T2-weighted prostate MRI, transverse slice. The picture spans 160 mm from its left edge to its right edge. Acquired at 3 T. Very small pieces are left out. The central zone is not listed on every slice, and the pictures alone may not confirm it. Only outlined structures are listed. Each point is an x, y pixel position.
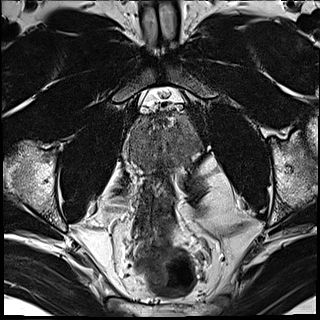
Peripheral zone: right part (144, 151); left part (184, 150). The transition zone (TZ) is at (165, 132). The anterior fibromuscular stroma (AFMS) is at (166, 113). The gland measures 33 mm transverse by 30 mm anteroposterior on this slice. The transition zone makes up about 20% of the gland's cross-section.